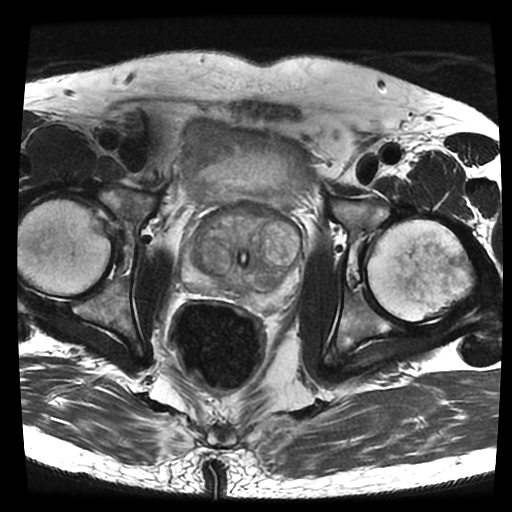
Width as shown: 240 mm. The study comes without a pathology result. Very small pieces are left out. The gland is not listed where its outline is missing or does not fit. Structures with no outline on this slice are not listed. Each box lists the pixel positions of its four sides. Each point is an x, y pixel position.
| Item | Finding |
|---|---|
| Study | Axial T2-weighted MRI of the prostate |
| Prostate gland | box left=178, top=201, right=310, bottom=315 |
| Central gland | (245, 250) |
| Periprostatic adipose tissue | (178, 205); (313, 212); on both sides of the gland; 0.3 times the gland's area |
| Lesion | none outlined |
| Gland size | 62 x 53 mm (transverse x anteroposterior) |